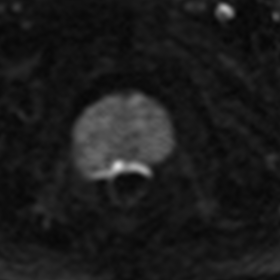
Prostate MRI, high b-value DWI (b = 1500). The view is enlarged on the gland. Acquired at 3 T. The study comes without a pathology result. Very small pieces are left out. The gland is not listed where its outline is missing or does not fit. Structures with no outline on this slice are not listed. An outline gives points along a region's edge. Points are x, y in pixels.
Position of the prostate: outline 105,85 156,89 181,111 184,154 165,179 143,189 88,192 69,176 62,155 63,122 81,98. The lesion is in the posterior gland on both sides of the midline, at outline 114,152 154,152 163,160 163,169 151,177 128,180 118,186 96,185 90,179 90,169 97,167 105,156. Relative to the tissue around it, it is hyperintense.